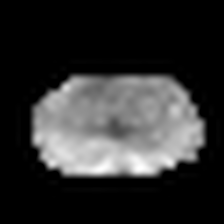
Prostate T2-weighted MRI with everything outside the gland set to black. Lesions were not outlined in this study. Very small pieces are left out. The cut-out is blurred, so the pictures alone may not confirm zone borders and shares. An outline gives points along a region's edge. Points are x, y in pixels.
Picture 1. Peripheral zone: outline (165, 76) (189, 92) (204, 122) (204, 144) (194, 161) (154, 176) (68, 176) (41, 160) (33, 144) (32, 114) (49, 91) (73, 78) (61, 110) (86, 132) (153, 133) (176, 111) (174, 99) (162, 86).
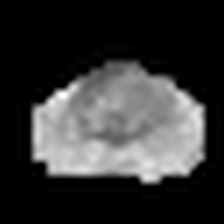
Picture 2. The peripheral zone is at outline (162, 74) (205, 107) (205, 158) (188, 176) (55, 177) (32, 158) (32, 108) (56, 90) (68, 92) (80, 132) (115, 145) (154, 128) (161, 101) (149, 78).
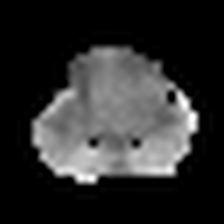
Picture 3. Position of the peripheral zone: outline (57, 91) (68, 95) (76, 128) (97, 147) (137, 146) (161, 128) (179, 91) (197, 115) (190, 150) (168, 176) (104, 176) (81, 183) (57, 175) (41, 160) (32, 138) (34, 120).
{"central gland": "about 40% of the outlined gland"}